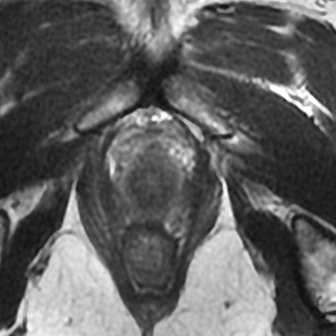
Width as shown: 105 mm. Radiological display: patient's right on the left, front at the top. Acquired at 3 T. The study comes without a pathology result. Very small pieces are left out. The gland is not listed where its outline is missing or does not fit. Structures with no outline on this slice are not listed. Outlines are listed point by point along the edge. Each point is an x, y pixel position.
Axial T2W image from a prostate MRI. This slice is at the apex. The prostate gland is at outline 151,110 184,126 201,152 192,203 158,228 128,215 106,170 114,130. This slice has no outlined lesion.